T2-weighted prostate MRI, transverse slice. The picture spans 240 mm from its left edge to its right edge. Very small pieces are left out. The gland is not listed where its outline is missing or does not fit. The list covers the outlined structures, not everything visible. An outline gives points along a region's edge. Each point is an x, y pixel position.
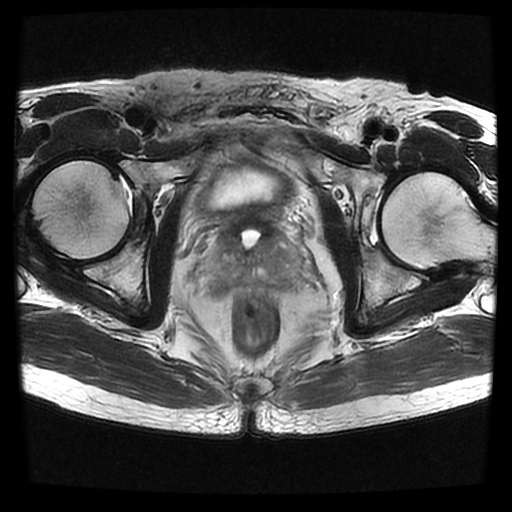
- Position of the prostate: outline 244,210 275,217 292,232 309,262 301,287 216,295 199,288 193,275 197,247 224,217.
- The periprostatic adipose tissue appears in 2 pieces: outline 187,206 215,218 215,222 195,248 195,295 186,306 178,307 173,299 172,260 178,222; outline 307,193 315,193 319,200 332,263 343,284 338,293 332,293 324,284 303,240 282,221 285,208. It is outlined on both sides of the prostate. Its area is about 0.6 times that of the gland on this slice.
- The lesion is in the right anterior gland, at outline 225,227 235,228 240,233 242,247 236,256 225,256 213,249 213,234. Size on this slice: 15 x 14 mm. It is hypointense to the adjacent prostate tissue.
- On this slice the prostate is 53 mm wide and 39 mm front to back.